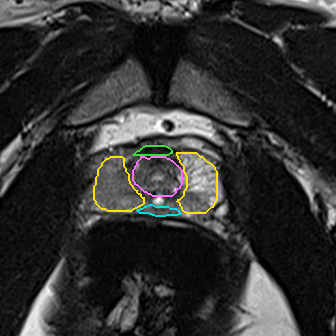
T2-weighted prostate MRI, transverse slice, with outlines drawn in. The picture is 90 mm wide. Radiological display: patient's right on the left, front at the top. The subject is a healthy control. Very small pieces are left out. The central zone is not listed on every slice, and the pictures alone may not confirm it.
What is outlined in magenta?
The transition zone.
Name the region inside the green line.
The anterior fibromuscular stroma (AFMS).
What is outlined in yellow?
The peripheral zone (PZ).
The gland measures 33 mm transverse by 19 mm anteroposterior on this slice. The peripheral zone is hyperintense to the transition zone.